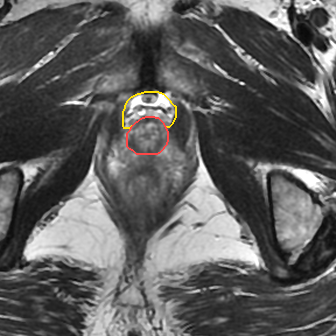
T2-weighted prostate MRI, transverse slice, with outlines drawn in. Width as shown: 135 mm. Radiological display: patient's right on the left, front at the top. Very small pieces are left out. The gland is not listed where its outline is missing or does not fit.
Yellow: the periprostatic adipose tissue. Outlined in red: the prostate gland.
This slice is at the apex.